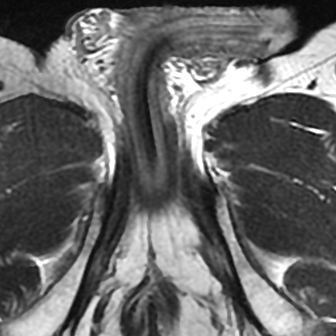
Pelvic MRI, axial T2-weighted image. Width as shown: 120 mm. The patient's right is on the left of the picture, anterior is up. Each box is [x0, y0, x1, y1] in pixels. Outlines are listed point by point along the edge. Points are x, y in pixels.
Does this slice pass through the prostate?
This slice does not pass through the prostate. The slice is inferior to the prostate apex.